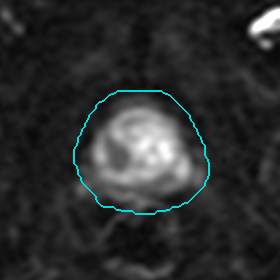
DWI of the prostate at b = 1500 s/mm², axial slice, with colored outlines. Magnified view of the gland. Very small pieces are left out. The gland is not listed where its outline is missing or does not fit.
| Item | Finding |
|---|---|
| Cyan | prostate |